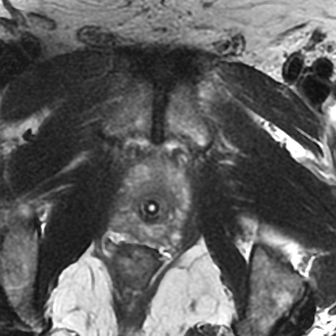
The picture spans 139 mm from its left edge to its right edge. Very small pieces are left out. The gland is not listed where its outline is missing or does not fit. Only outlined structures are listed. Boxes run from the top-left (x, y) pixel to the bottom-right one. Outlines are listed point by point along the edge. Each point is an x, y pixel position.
Axial T2-weighted MRI of the prostate. The slice passes through the prostate at the apex. Position of the prostate: box (108, 147) to (196, 248). Central gland: box (132, 179) to (177, 230). The periprostatic fat is at outline 148,130 160,139 169,136 178,136 184,139 196,155 195,163 192,166 182,164 174,154 163,147 138,149 132,152 122,150 122,141 127,135 133,132. It is outlined anterior to the prostate. Anterior midline fat thickness: 4 mm. This slice has no outlined lesion. The gland measures 36 mm transverse by 42 mm anteroposterior on this slice.